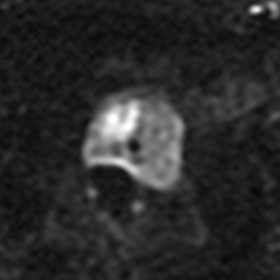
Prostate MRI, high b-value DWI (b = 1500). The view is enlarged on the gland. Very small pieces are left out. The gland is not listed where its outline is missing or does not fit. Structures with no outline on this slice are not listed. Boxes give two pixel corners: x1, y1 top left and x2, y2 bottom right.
The prostate gland is at box x1=78 y1=92 x2=187 y2=187. The lesion is in the right anterior gland, at box x1=98 y1=101 x2=139 y2=146. Relative to the tissue around it, it is markedly hyperintense.